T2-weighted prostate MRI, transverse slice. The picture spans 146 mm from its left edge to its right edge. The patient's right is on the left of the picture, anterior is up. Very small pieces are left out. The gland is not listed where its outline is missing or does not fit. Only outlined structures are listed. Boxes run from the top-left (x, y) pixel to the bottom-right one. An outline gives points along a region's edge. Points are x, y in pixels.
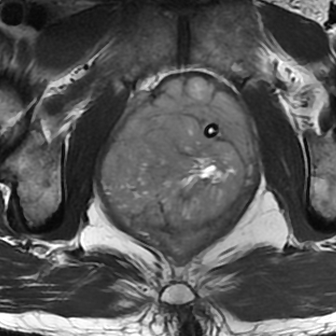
Findings: Level: mid-gland. Prostate gland: box (99, 73) to (259, 254). The periprostatic adipose tissue is at outline 163,65 214,67 234,79 242,89 243,95 234,95 227,86 214,80 207,74 196,73 186,73 174,77 162,87 158,87 146,93 134,92 133,79 137,75 143,71. It lies anterior to the gland. In the midline the fat in front of the gland is 4 mm thick. The lesion lies in the gland on both sides of the midline, in 2 parts on this slice: box (105, 113) to (245, 230); outline 177,78 202,79 213,85 244,112 248,119 246,130 230,127 209,109 189,99 169,94 168,88. It takes up about 70% of the gland's cross-section.